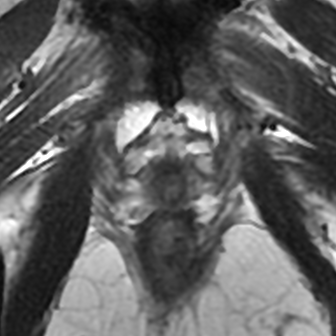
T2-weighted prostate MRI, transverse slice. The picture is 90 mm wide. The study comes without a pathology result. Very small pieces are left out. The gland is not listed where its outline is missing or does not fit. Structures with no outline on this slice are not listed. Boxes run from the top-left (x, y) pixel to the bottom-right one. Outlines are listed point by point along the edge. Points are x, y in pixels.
- Prostate gland: box (112, 115) to (224, 228).
- Central gland: box (140, 153) to (205, 209).
- The periprostatic adipose tissue appears in 2 pieces: outline 139,86 158,89 166,99 164,113 116,152 111,142 115,106 129,90; outline 189,88 209,92 224,107 222,141 198,128 187,113 172,109 172,97. It is outlined anterior to the prostate. Fat-to-gland area ratio on this slice: about 0.4.
- No lesion is outlined on this slice.
- The gland measures 30 mm transverse by 30 mm anteroposterior on this slice.
- About 30% of the gland's area here is central gland.